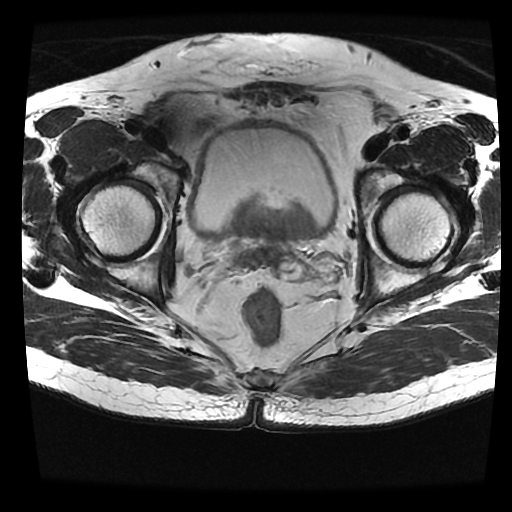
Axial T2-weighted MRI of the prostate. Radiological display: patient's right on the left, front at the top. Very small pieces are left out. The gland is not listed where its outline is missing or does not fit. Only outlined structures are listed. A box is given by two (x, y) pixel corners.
Findings: The lesion lies in the prostate region, mostly right of the midline: box (239, 245)-(285, 272).